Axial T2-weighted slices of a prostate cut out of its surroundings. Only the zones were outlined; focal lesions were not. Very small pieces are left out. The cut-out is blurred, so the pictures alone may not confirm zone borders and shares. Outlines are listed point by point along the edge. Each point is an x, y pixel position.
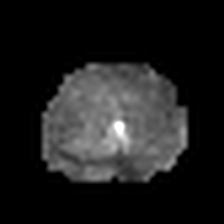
Picture 1. Position of the peripheral zone: outline (179, 106) (187, 109) (187, 147) (170, 170) (158, 172) (148, 181) (122, 182) (114, 178) (74, 182) (61, 172) (49, 170) (43, 159) (44, 114) (47, 130) (65, 148) (85, 155) (123, 155) (169, 143).
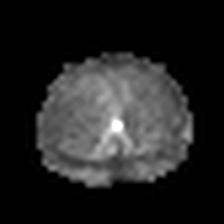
Picture 2. The peripheral zone is at outline (184, 103) (193, 117) (193, 139) (188, 147) (187, 158) (174, 171) (154, 181) (116, 182) (110, 187) (88, 187) (50, 171) (43, 164) (42, 153) (37, 147) (37, 114) (45, 108) (48, 146) (56, 150) (62, 160) (84, 171) (92, 171) (98, 166) (119, 160) (157, 160) (173, 149) (182, 129).
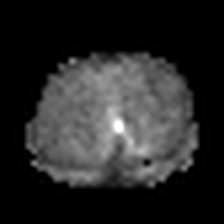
Picture 3. Position of the peripheral zone: outline (190, 123) (198, 126) (198, 147) (193, 153) (192, 164) (153, 187) (72, 187) (54, 181) (38, 170) (33, 164) (35, 158) (26, 146) (29, 125) (36, 130) (37, 141) (48, 157) (61, 165) (94, 166) (116, 160) (130, 166) (143, 166) (163, 160) (187, 136).
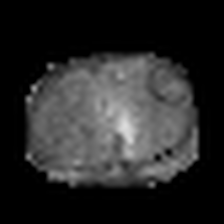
Picture 4. Position of the peripheral zone: outline (196, 125) (198, 158) (170, 181) (153, 187) (72, 187) (49, 181) (46, 173) (27, 159) (27, 151) (34, 150) (40, 160) (54, 166) (83, 166) (97, 160) (157, 160) (185, 144) (193, 136).
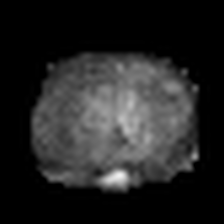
Picture 5. The peripheral zone is at outline (196, 125) (198, 158) (191, 170) (179, 172) (167, 182) (148, 182) (126, 192) (108, 193) (94, 187) (66, 187) (60, 182) (49, 181) (37, 169) (39, 161) (45, 161) (52, 171) (108, 171) (115, 166) (163, 165) (187, 146).
The central gland accounts for about 80% of the outlined gland volume. About 20% of the outlined gland is peripheral zone.